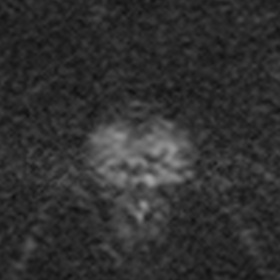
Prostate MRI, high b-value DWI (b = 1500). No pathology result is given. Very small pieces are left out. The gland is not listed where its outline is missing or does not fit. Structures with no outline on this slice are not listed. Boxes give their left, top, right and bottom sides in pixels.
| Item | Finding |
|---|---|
| Prostate gland | box left=88, top=123, right=195, bottom=190 |
| Lesion | none outlined |